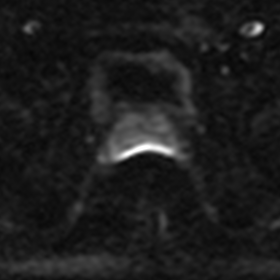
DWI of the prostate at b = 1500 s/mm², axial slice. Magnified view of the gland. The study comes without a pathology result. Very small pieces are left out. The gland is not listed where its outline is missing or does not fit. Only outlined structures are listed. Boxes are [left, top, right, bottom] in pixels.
{"prostate": "box [100, 112, 191, 166]", "lesion": "none outlined"}